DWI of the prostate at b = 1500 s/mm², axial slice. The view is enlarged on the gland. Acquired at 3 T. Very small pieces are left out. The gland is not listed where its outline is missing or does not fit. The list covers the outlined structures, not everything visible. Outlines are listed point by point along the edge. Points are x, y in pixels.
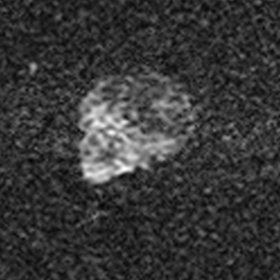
Position of the prostate gland: outline 140,63 172,71 195,90 204,107 204,129 197,145 186,156 161,163 151,170 132,172 104,188 90,188 73,169 78,149 78,126 74,114 78,96 99,75 124,71. The lesion lies in the right side of the gland, crossing the midline: outline 105,82 110,82 107,90 110,99 135,122 174,136 177,147 159,159 138,163 94,184 85,179 80,167 80,103 85,95. It takes up about 45% of the gland's cross-section. It is markedly hyperintense to the adjacent prostate tissue.